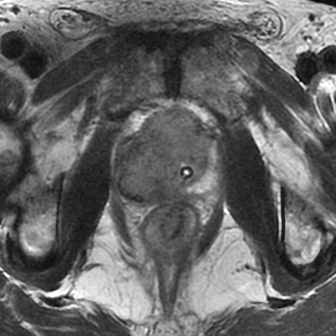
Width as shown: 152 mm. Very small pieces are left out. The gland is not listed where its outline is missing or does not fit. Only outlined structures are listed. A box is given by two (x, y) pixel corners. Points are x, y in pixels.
- Axial T2-weighted MRI of the prostate.
- Level: mid-gland.
- Position of the prostate gland: box (116, 110)-(223, 202).
- Position of the periprostatic fat: (144, 110). It is outlined anterior to the prostate. In the midline the fat in front of the gland is 5 mm thick.
- The lesion lies in the right side of the gland, crossing the midline: box (118, 112)-(210, 200). It measures 45 x 34 mm. It occupies about 70% of the gland on this slice.